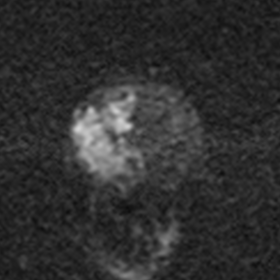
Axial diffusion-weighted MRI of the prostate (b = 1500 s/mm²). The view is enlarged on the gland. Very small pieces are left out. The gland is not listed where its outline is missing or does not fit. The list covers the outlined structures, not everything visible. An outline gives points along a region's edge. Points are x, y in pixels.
Prostate: outline (119, 80) (161, 80) (174, 85) (193, 107) (200, 133) (200, 156) (175, 185) (143, 193) (111, 195) (95, 186) (78, 165) (64, 127) (64, 109) (83, 92). The lesion (right side of the gland): outline (118, 92) (135, 92) (135, 117) (116, 134) (123, 140) (137, 140) (145, 158) (140, 167) (125, 177) (99, 179) (78, 151) (71, 120) (81, 110) (100, 106). It takes up about 35% of the gland's cross-section. It is markedly hyperintense to the adjacent prostate tissue.